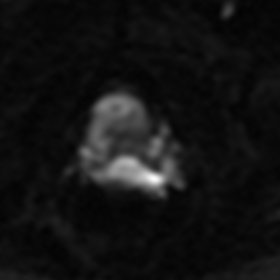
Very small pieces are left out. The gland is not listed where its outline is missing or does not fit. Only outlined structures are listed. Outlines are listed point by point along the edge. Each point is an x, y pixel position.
Findings: Axial diffusion-weighted MRI of the prostate (b = 2000 s/mm²). Prostate gland: outline 112,81 141,85 162,106 186,158 185,193 172,200 129,200 77,185 73,146 87,113 87,93. The lesion lies in the prostate region, mostly left of the midline: outline 118,150 151,153 171,163 172,186 160,194 119,180 108,169 108,157. It is markedly hyperintense to the adjacent prostate tissue.